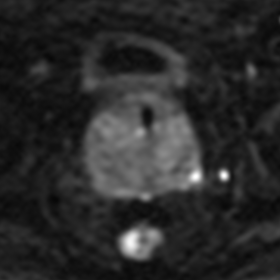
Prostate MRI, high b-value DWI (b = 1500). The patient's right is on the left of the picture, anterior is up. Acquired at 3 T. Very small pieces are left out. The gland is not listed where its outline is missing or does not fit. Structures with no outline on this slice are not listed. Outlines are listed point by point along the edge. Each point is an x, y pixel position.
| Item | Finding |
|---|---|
| Prostate gland | outline 118,86 167,91 189,106 199,120 209,174 186,202 150,213 111,213 87,195 74,164 77,129 87,110 |
| Lesion | none outlined |